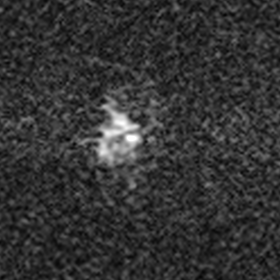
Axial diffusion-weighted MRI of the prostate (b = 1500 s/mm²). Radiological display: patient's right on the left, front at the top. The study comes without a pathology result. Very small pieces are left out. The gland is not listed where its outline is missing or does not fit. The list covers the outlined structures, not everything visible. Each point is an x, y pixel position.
The lesion lies in the prostate region, mostly right of the midline: (120, 137).